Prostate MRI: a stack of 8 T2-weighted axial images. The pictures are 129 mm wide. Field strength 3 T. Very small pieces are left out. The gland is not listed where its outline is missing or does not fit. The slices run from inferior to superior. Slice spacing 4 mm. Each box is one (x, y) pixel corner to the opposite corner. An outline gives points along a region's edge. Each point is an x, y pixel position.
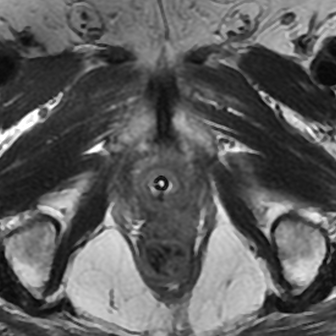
Picture 1, apex. The lesion is in the left posterior gland, crossing the midline, at box (143, 204) to (200, 244).
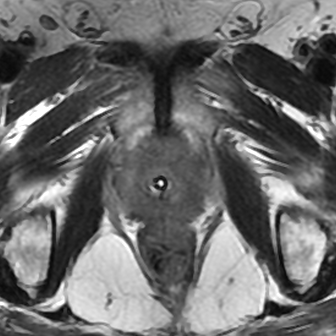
Picture 2, apex. The lesion lies in the gland on both sides of the midline, in 2 parts on this slice: box (125, 180) to (205, 223); box (143, 134) to (204, 179).
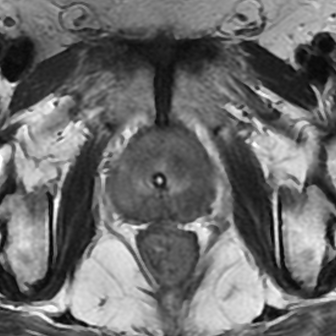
Picture 3, mid-gland. Periprostatic fat: outline 173,108 193,112 208,128 229,166 232,193 226,196 224,172 207,145 185,127 159,124 135,134 118,154 107,182 107,196 115,219 101,220 95,205 93,176 93,158 99,140 119,118 131,110 158,114. The lesion is in the left posterior gland, crossing the midline, at outline 199,161 210,163 219,192 219,203 208,217 195,226 178,226 168,220 137,223 131,219 133,205 147,196 188,187 191,169.
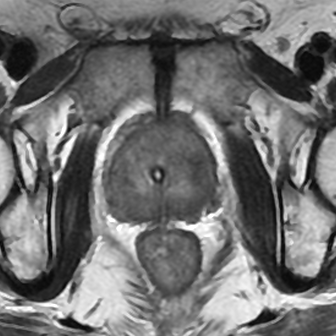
Picture 4, mid-gland. Position of the periprostatic fat: outline 138,94 156,98 175,95 187,96 205,107 216,117 225,130 234,155 236,187 241,200 241,217 238,222 230,221 229,202 227,199 229,185 224,161 217,150 209,144 197,124 185,112 156,106 136,113 124,121 114,132 101,180 101,222 105,227 105,234 94,239 87,238 84,230 85,201 99,133 112,111 122,101. The lesion lies in the posterior gland on both sides of the midline, in 2 parts on this slice: box (106, 189) to (163, 227); box (165, 157) to (221, 228).
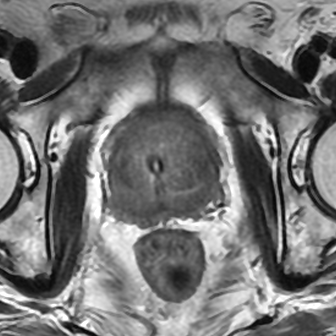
Picture 5, mid-gland. The periprostatic fat is at outline 144,75 157,86 168,85 181,78 199,79 221,101 242,156 248,195 252,202 251,214 242,229 230,226 221,218 230,199 234,180 232,158 224,141 185,103 148,101 130,110 110,131 101,154 98,179 98,191 107,217 105,232 95,244 83,244 79,239 78,214 85,152 94,112 110,90. The lesion lies in the posterior gland on both sides of the midline, in 2 parts on this slice: box (106, 177) to (167, 231); box (171, 166) to (220, 222).
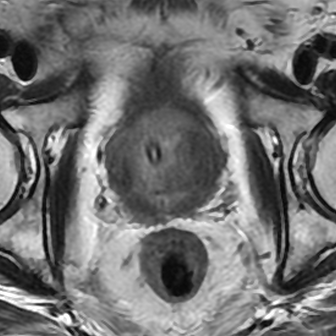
Picture 6, mid-gland. Periprostatic fat: right part outline 110,75 124,78 129,86 125,108 114,121 101,156 115,219 96,240 87,277 75,281 67,267 67,231 83,112 95,84; left part outline 216,69 232,78 254,200 262,219 280,245 280,266 269,283 262,264 232,222 227,217 208,212 229,185 235,168 235,154 230,143 196,95 201,76. The lesion is in the gland on both sides of the midline, in 2 parts on this slice, at outline 112,154 122,154 128,164 132,176 130,192 144,190 156,206 169,214 167,226 144,227 131,217 127,209 128,197 116,196 111,188 109,158; box (174, 130) to (229, 215).
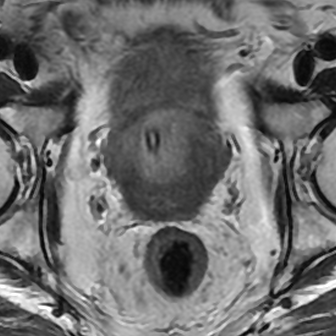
Picture 7, base. Periprostatic fat: right part outline 88,84 110,111 109,126 94,144 95,160 128,225 106,241 99,287 84,293 65,267 63,250 74,107; left part outline 229,75 245,81 251,89 263,118 265,145 273,166 273,210 279,240 265,275 257,271 257,252 248,238 230,222 213,215 233,190 243,163 236,130 218,118 210,105 210,92. The lesion (prostate region, across the midline): outline 202,139 227,143 235,152 232,167 203,212 184,220 157,221 133,210 122,188 122,163 132,162 151,183 173,182 193,172 194,152.
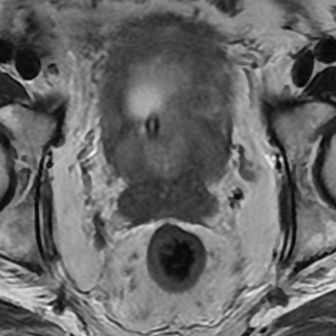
Picture 8. The lesion (prostate region, across the midline): box (116, 171) to (221, 223).
Prostate: 52 mm transverse, 52 mm anteroposterior, 32 mm craniocaudal; outlined volume about 49 mL. The lesion: posterior gland on both sides of the midline, outlined on pictures 1 to 8, about 18 mL; hypointense to the adjacent tissue on picture 7.